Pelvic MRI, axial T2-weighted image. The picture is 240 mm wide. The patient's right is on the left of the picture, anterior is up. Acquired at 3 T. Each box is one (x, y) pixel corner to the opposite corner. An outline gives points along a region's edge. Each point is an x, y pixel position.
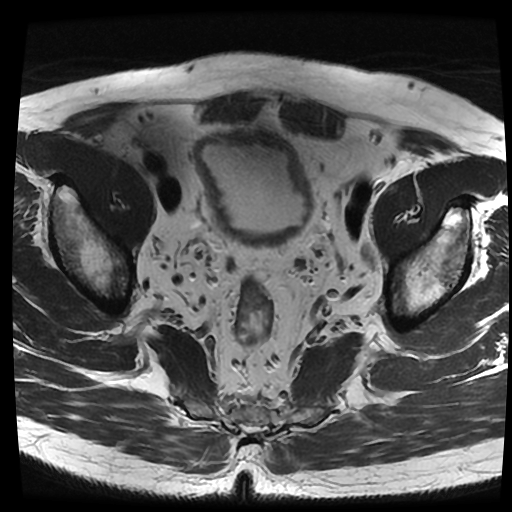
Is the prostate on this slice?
No. The slice is superior to the prostate base.